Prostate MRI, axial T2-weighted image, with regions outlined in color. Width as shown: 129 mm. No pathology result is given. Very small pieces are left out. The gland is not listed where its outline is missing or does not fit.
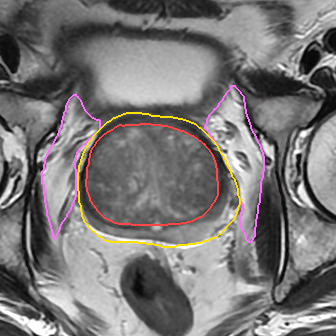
Outlines: Red: the central gland. Outlined in magenta: the periprostatic fat. Outlined in yellow: the prostate.
This slice is at the mid-gland. About 70% of the gland's area here is central gland.